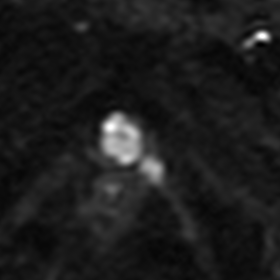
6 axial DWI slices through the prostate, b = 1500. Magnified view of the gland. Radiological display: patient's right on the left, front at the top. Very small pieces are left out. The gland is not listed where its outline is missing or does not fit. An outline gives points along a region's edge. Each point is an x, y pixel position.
Picture 1. Position of the prostate: outline 105,100 136,103 158,121 166,157 154,173 106,177 82,161 79,129. The lesion (right side of the gland, crossing the midline): outline 108,108 130,108 144,122 148,146 133,172 111,172 93,153 93,127.
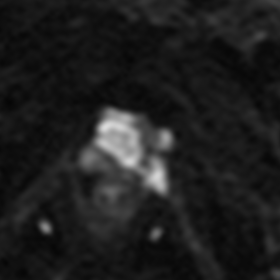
Picture 2. Position of the prostate: outline 102,93 136,93 172,118 183,147 183,178 168,207 135,207 101,187 62,178 65,153 88,130. The lesion lies in the left side of the gland, crossing the midline: outline 123,101 154,115 168,129 172,163 165,184 157,189 125,182 93,146 97,112 105,104.
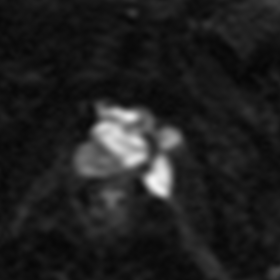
Picture 3. Position of the prostate: outline 93,96 106,103 163,110 183,126 183,171 171,200 156,204 119,184 88,187 66,176 65,150 85,126 85,105. The lesion is in the gland on both sides of the midline, at outline 98,108 144,114 168,126 175,136 175,171 161,189 138,182 94,151 93,117.
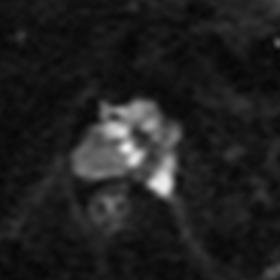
Picture 4. Position of the prostate: outline 115,90 160,94 178,115 185,158 178,182 164,196 148,200 111,186 88,186 63,172 62,150 73,126 91,101. The lesion (left side of the gland, crossing the midline): outline 109,104 143,104 171,118 175,157 154,189 135,189 128,182 101,135 100,113.
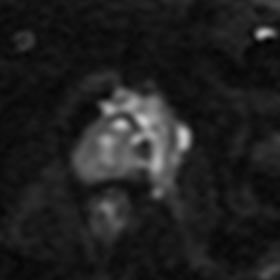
Picture 5. Prostate: outline 122,77 157,84 185,108 195,129 195,155 170,193 157,193 149,186 80,189 73,181 73,146 87,105 104,84. The lesion (left side of the gland, crossing the midline): outline 125,84 161,91 189,127 182,164 164,182 148,181 144,154 128,128 97,127 97,112 103,109 107,92.
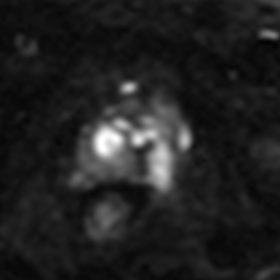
Picture 6. Prostate: outline 144,80 181,84 199,112 199,137 185,178 170,193 71,193 59,178 59,150 73,119 104,91. The lesion (left side of the gland): outline 149,101 164,101 175,112 182,150 178,168 165,185 139,189 138,112.
The prostate has its largest area on picture 6. The lesion: left side of the gland, crossing the midline, outlined on pictures 1 to 6; hyperintense to the adjacent tissue on picture 5.